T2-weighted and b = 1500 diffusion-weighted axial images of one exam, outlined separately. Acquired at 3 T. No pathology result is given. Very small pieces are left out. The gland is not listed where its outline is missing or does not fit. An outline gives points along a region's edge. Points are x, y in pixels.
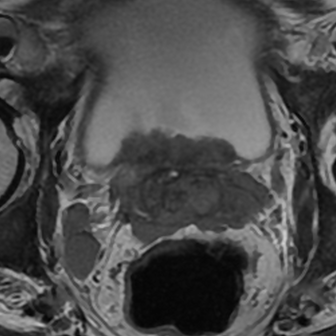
T2: lesion at outline (138, 134) (232, 141) (274, 191) (275, 204) (232, 227) (157, 235) (132, 230) (105, 204) (104, 184) (121, 141).
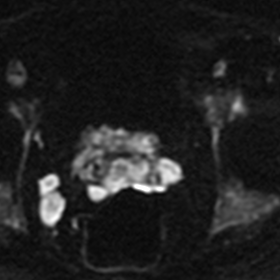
DWI: lesion at outline (117, 124) (135, 126) (161, 141) (183, 165) (183, 178) (146, 195) (120, 193) (103, 200) (90, 200) (81, 195) (82, 188) (75, 181) (75, 157) (83, 133) (90, 128).
The lesion outlined on T2 is in the prostate region, across the midline. The lesion outlined on DWI is in the gland on both sides of the midline.